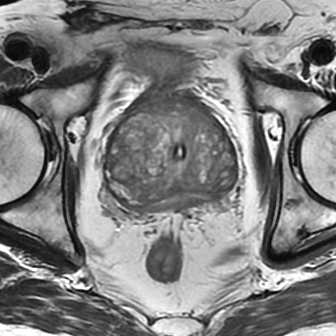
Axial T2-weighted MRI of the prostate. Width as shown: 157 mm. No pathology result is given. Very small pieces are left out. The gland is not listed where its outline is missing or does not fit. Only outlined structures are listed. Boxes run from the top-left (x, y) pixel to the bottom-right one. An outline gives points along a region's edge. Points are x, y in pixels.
Findings: Level: mid-gland. Prostate: box (99, 88) to (246, 219). Central gland: box (107, 101) to (238, 208). The periprostatic fat appears in 2 pieces: outline 114,64 126,64 148,73 151,81 147,90 123,109 103,142 95,184 105,204 124,220 105,249 90,252 81,240 76,223 77,182 83,147 97,111 100,86 105,73; outline 222,58 240,62 244,70 258,130 259,188 265,208 257,228 248,232 242,232 239,220 241,193 248,183 245,144 232,119 196,87 197,74. It is outlined on both sides of the prostate. No lesion is outlined on this slice. On this slice the prostate is 68 mm wide and 61 mm front to back. About 75% of the gland's area here is central gland.